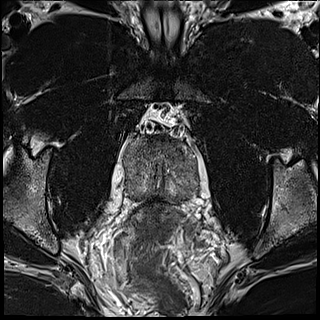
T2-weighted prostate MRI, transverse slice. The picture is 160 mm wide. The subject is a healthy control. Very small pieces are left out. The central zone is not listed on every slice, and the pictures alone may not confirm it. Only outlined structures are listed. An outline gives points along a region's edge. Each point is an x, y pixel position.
Peripheral zone: right part outline 141,139 148,140 142,157 142,163 150,176 150,186 144,199 142,201 134,201 129,197 126,190 124,155 130,143 133,140; left part outline 173,142 187,143 196,161 197,190 186,200 177,200 166,185 166,179 182,170 182,153. Transition zone (TZ): outline 151,144 160,144 178,150 181,155 180,170 178,172 167,172 162,168 158,168 150,175 145,170 142,156 146,147. The anterior fibromuscular stroma is at outline 150,133 168,136 173,143 154,145 146,136. The transition zone makes up about 25% of the gland's cross-section.